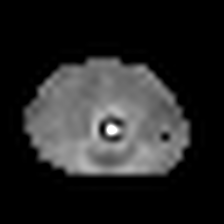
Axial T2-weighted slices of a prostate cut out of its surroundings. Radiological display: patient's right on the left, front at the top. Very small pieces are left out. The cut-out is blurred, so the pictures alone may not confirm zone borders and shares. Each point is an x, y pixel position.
Picture 1. The peripheral zone (PZ) is at (157, 161).
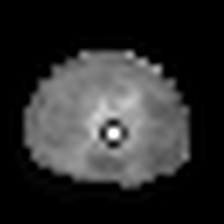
Picture 2. Position of the peripheral zone (PZ): (129, 174).
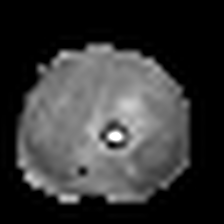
Picture 3. Position of the peripheral zone (PZ): (94, 182).
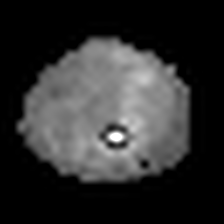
Picture 4. The peripheral zone (PZ) appears in 2 pieces: (30, 139); (168, 158).
Summary: The prostate has its largest area on picture 3. About 80% of the outlined gland is central gland. The peripheral zone accounts for about 20% of the outlined gland volume.